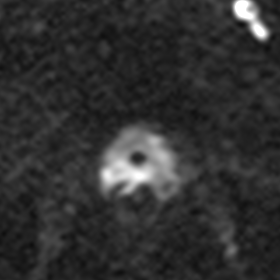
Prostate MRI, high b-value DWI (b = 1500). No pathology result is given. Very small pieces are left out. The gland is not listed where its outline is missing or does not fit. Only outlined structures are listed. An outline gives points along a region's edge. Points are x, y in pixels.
{"prostate gland": "outline 123,120 158,120 177,139 188,166 188,194 183,200 119,204 94,197 93,158 111,128", "lesion": "none outlined"}